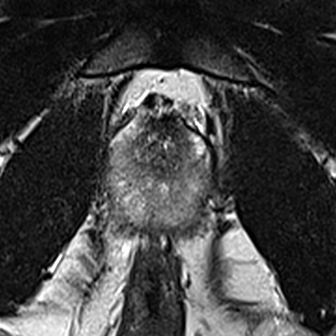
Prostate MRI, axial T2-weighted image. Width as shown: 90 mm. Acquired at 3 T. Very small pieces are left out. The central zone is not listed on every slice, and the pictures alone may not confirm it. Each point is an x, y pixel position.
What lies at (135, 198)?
The peripheral zone.
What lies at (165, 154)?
The transition zone (TZ).
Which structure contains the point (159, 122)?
The anterior fibromuscular stroma (AFMS).